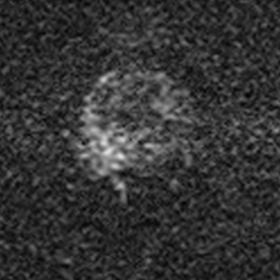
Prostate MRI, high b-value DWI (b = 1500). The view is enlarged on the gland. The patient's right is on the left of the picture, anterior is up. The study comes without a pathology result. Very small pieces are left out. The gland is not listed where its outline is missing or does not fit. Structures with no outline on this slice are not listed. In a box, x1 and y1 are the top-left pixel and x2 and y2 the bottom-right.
Findings: Position of the prostate: box x1=75 y1=66 x2=197 y2=189. The lesion (right posterior gland): box x1=78 y1=107 x2=143 y2=177. It takes up about 25% of the gland's cross-section. Relative to the tissue around it, it is markedly hyperintense.